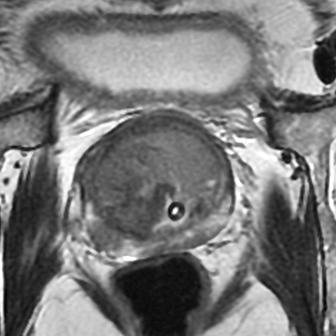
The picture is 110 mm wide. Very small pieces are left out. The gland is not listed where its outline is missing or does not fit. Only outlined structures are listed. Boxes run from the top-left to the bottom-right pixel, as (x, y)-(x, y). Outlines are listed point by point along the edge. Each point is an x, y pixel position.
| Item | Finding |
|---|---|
| Study | T2-weighted prostate MRI, transverse slice |
| Level | mid-gland |
| Prostate | box (72, 115)-(236, 263) |
| Central gland | box (87, 153)-(166, 237) |
| Periprostatic adipose tissue | outline (58, 93) (101, 107) (154, 107) (187, 101) (196, 110) (246, 114) (267, 130) (257, 192) (260, 232) (216, 299) (194, 251) (209, 250) (240, 215) (234, 152) (187, 115) (131, 121) (87, 149) (72, 176) (72, 225) (82, 240) (115, 268) (105, 276) (78, 276) (56, 225); anterior to and on both sides of the gland |
| Lesion | left anterior gland, crossing the midline; box (115, 131)-(220, 206); 38 x 18 mm |